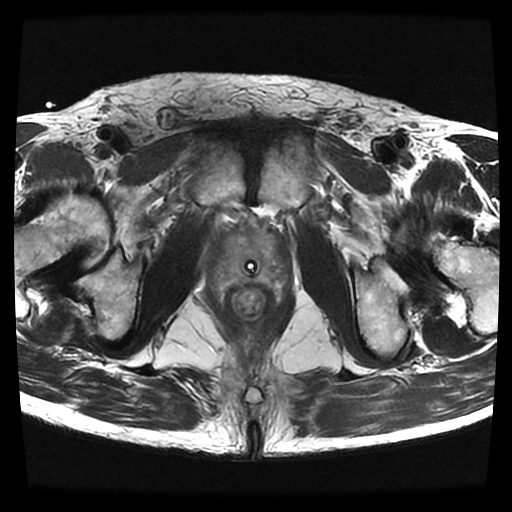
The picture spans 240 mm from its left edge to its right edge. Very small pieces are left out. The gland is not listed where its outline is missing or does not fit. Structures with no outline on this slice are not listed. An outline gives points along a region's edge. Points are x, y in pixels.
- Prostate MRI, axial T2-weighted image.
- This slice is at the apex.
- Prostate: outline 253,218 269,219 283,234 289,250 285,285 216,290 209,282 209,263 218,236 225,228.
- Position of the periprostatic fat: outline 231,196 239,196 254,206 269,202 282,203 287,216 285,228 277,227 266,216 257,215 224,226 217,233 212,233 212,216 216,207. It is outlined anterior to the prostate.
- This slice has no outlined lesion.
- The gland measures 38 mm transverse by 34 mm anteroposterior on this slice.